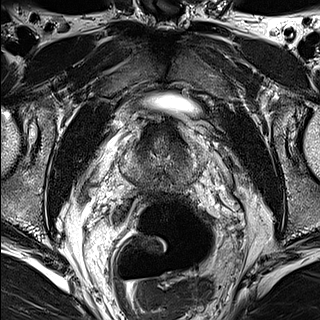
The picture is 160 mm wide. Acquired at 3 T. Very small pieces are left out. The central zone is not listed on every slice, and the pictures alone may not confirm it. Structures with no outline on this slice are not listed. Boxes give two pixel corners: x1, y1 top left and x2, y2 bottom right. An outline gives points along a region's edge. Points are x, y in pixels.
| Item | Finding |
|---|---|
| Study | Prostate MRI, axial T2-weighted image |
| Peripheral zone | right box x1=121 y1=146 x2=151 y2=186; left outline 188,139 193,139 204,147 208,155 208,162 202,173 195,180 188,184 182,184 173,176 173,171 183,167 192,156 |
| Transition zone (TZ) | box x1=143 y1=141 x2=192 y2=171 |
| Central zone | box x1=144 y1=173 x2=185 y2=194 |
| Gland size | 43 x 27 mm (transverse x anteroposterior) |
| Transition zone share | about 40% of the gland's area |
| Peripheral zone signal | hyperintense to the transition zone |